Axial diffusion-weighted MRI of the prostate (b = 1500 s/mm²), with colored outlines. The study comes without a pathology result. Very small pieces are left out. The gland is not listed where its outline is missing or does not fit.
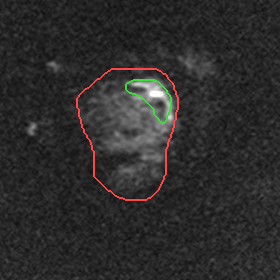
- The red line outlines the prostate gland.
- Outlined in green: a lesion in the left anterior gland.
The lesion is markedly hyperintense to the adjacent prostate tissue.